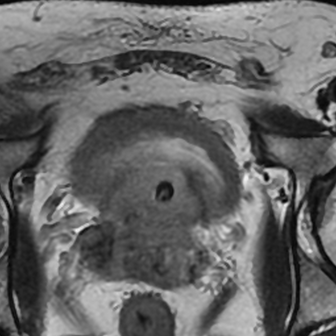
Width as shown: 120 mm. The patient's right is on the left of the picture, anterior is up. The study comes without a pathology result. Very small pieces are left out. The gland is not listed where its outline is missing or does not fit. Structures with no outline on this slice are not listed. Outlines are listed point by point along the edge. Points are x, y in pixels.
Findings: Axial T2W image from a prostate MRI. The lesion is in the prostate region, mostly right of the midline, in 2 parts on this slice, at outline 98,219 120,224 119,252 109,274 86,278 73,266 69,247 83,226; outline 133,240 168,250 178,269 176,287 146,290 122,278 120,254.